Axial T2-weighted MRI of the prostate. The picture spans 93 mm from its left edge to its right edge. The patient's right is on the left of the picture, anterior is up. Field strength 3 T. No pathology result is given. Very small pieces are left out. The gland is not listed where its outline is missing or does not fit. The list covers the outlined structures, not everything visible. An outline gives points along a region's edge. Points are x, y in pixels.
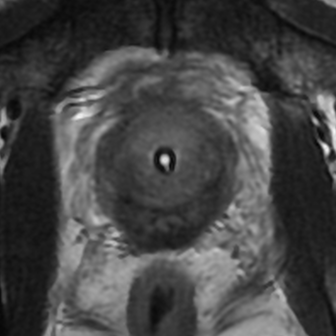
This slice is at the base. Position of the prostate gland: outline 150,89 211,103 234,123 246,163 236,211 174,255 128,253 84,191 103,124. Central gland: outline 154,105 214,123 229,154 221,187 165,216 129,210 103,171 116,119. Periprostatic adipose tissue: outline 134,44 227,57 261,80 276,134 268,247 253,251 237,226 244,164 232,125 176,91 136,96 107,123 84,176 95,222 71,225 63,217 52,140 59,87 104,52. It is outlined anterior to and on both sides of the prostate. Anterior midline fat thickness: 11 mm. Fat-to-gland area ratio on this slice: about 1.0. No lesion is outlined on this slice. On this slice the prostate is 44 mm wide and 45 mm front to back.